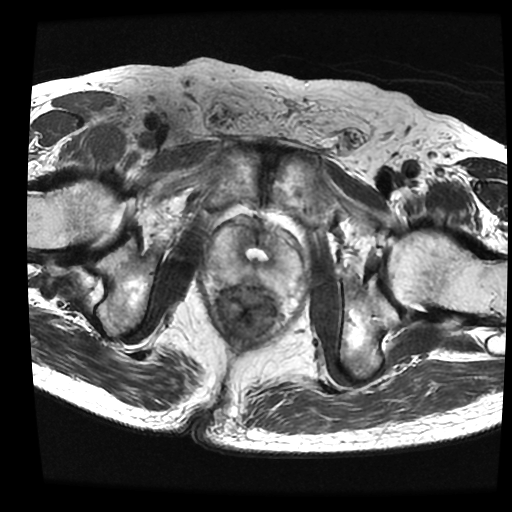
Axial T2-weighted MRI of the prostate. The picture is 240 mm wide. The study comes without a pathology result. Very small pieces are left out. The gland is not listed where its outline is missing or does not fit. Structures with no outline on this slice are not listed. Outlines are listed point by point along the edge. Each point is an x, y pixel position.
Findings: This slice is at the mid-gland. The prostate is at outline 239,213 284,226 298,237 307,257 304,299 277,298 249,285 226,290 208,285 202,268 205,240 216,226. Central gland: outline 247,218 284,230 284,254 274,268 248,272 237,263 233,236. Position of the periprostatic fat: outline 236,198 250,202 259,208 283,208 303,220 310,232 310,260 296,236 283,226 253,215 240,213 218,226 207,229 212,214 219,207. It is outlined anterior to and on both sides of the prostate, more on the left. The lesion (left anterior central gland, crossing the midline): outline 247,224 256,224 264,230 276,232 280,239 278,249 275,251 259,250 245,240 242,232. It measures 19 x 11 mm. It is hypointense to the adjacent prostate tissue. On this slice the prostate is 49 mm wide and 41 mm front to back. About 30% of the gland's area here is central gland.